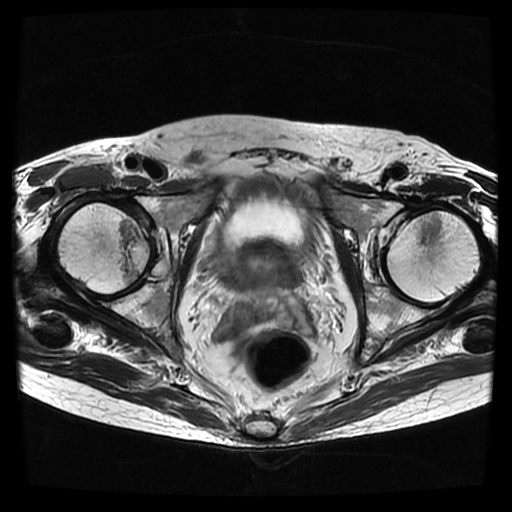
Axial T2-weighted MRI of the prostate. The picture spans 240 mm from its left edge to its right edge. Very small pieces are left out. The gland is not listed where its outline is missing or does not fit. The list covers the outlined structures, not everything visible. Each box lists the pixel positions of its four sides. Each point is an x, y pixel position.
{"prostate gland": "box left=209, top=298, right=259, bottom=342; box left=235, top=244, right=309, bottom=296", "lesion 1": "left anterior gland; (289, 277); 15 x 13 mm; mildly hypointense to the adjacent tissue", "lesion 2": "right posterior gland; box left=209, top=298, right=259, bottom=342; 27 x 17 mm; about 35% of the gland's cross-section"}